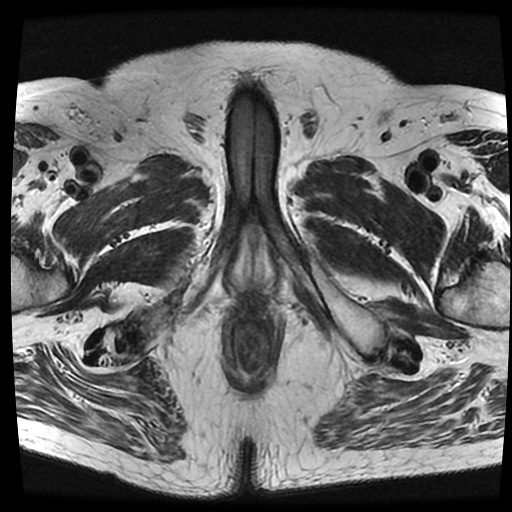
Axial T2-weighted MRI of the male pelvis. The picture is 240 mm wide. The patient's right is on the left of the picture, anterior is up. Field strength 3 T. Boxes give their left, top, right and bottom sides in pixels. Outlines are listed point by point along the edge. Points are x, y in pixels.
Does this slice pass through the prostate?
The prostate is not on this slice. The slice lies below the apex of the gland.